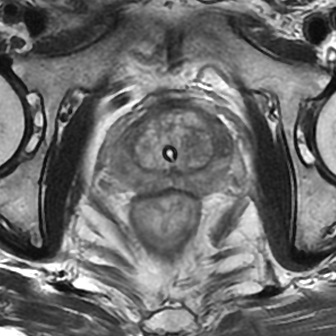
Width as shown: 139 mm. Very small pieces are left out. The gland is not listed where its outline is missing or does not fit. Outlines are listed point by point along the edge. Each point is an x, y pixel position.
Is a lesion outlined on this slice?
Yes, one.
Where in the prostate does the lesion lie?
In the left central gland.
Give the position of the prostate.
Outline 157,95 195,96 226,120 234,172 219,189 145,193 123,185 109,171 109,134 135,102.
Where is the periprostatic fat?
Outline 124,54 158,64 167,73 210,64 242,87 250,104 256,136 258,172 251,185 243,183 228,126 221,116 184,90 161,88 139,96 111,126 100,145 90,187 85,193 79,191 77,167 91,113 113,64.
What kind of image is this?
T2-weighted prostate MRI, transverse slice.
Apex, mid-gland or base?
Mid-gland.
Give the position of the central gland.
Outline 166,105 197,109 211,134 208,159 184,173 144,167 132,153 140,121.